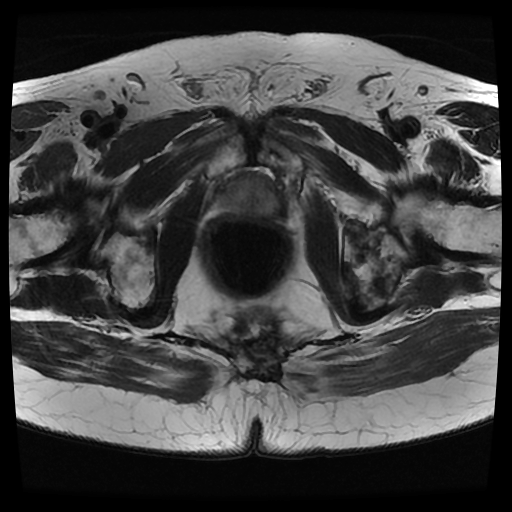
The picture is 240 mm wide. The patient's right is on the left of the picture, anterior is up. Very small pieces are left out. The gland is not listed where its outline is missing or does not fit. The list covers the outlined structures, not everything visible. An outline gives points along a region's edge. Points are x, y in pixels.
{"study": "Axial T2W image from a prostate MRI", "prostate": "outline (241, 169) (275, 174) (287, 194) (288, 223) (267, 224) (213, 212) (214, 192)", "lesion": "left side of the gland; outline (257, 184) (270, 184) (280, 196) (281, 211) (276, 218) (260, 219) (253, 214) (250, 195); 18 x 14 mm; about 30% of the gland's cross-section", "gland size": "36 x 25 mm (transverse x anteroposterior)"}